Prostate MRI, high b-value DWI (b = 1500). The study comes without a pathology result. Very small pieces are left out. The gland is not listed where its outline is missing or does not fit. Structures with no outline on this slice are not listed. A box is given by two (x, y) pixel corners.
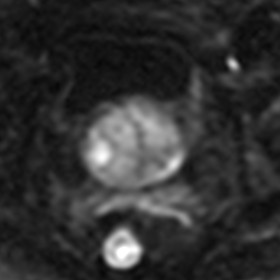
Prostate: box (72, 92)-(186, 193). The lesion lies in the right side of the gland: box (79, 125)-(118, 170). Relative to the tissue around it, it is hyperintense.